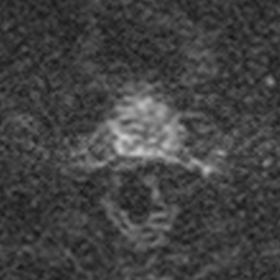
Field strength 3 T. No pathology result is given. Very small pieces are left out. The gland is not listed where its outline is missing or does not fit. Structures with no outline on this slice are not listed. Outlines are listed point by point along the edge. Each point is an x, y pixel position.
{"study": "Axial diffusion-weighted MRI of the prostate (b = 1500 s/mm²)", "prostate": "outline 137,92 162,97 190,115 198,132 198,158 187,170 181,173 124,170 104,155 106,115 121,100", "lesion": "none outlined"}